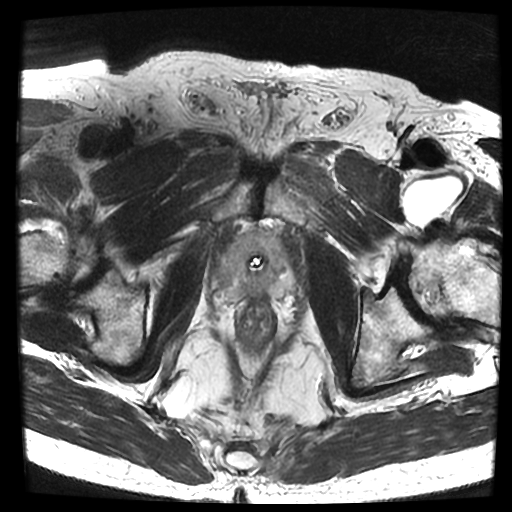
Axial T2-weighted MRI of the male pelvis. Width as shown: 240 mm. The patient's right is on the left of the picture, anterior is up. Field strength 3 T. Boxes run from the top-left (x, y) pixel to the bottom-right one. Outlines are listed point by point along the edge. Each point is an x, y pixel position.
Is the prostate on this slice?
Yes.
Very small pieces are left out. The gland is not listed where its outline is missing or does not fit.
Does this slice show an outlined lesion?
Yes, two separate areas.
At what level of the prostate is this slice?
Apex.
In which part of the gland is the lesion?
In the gland on both sides of the midline, in 2 parts on this slice.
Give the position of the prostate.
(255, 267).
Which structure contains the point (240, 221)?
The periprostatic adipose tissue.
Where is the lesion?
(230, 252); (259, 285).